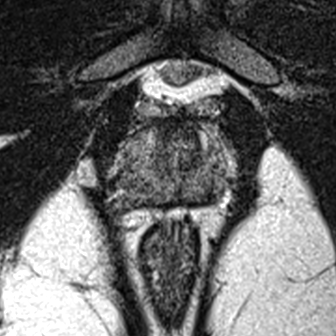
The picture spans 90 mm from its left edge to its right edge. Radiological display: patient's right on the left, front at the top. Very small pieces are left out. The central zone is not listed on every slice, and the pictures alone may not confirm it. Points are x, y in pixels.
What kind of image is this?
Axial T2W image from a prostate MRI.
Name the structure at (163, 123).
The anterior fibromuscular stroma.
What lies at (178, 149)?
The transition zone.
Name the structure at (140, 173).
The peripheral zone.